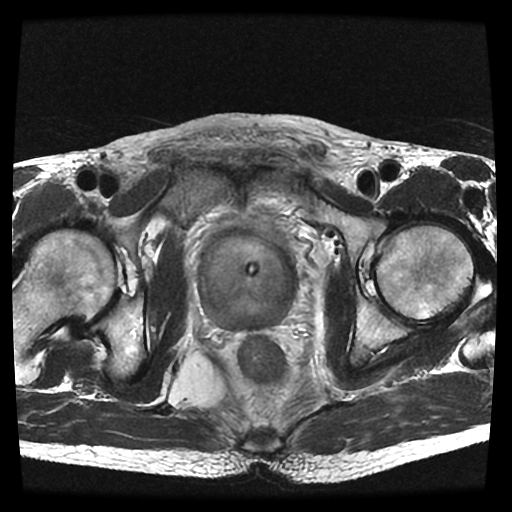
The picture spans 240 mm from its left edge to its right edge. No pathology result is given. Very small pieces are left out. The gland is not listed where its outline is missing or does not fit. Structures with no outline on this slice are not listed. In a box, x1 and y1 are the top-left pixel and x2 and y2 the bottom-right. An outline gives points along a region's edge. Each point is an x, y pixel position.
Prostate MRI, axial T2-weighted image. Prostate gland: box x1=198 y1=221 x2=302 y2=334. Position of the central gland: box x1=208 y1=238 x2=287 y2=316. Position of the periprostatic fat: outline 261,193 289,199 308,216 322,236 325,282 318,323 310,326 294,318 304,295 304,273 293,236 269,219 241,219 210,231 199,249 195,282 199,303 214,329 214,337 210,340 192,338 186,332 186,291 181,265 182,242 188,227 198,213 216,202 237,206. It lies anterior to and on both sides of the gland. Anterior midline fat thickness: 8 mm. The lesion lies in the left posterior gland: box x1=254 y1=306 x2=287 y2=329. It measures 18 x 9 mm. On this slice the prostate is 49 mm wide and 53 mm front to back. The central gland makes up about 50% of the gland's cross-section.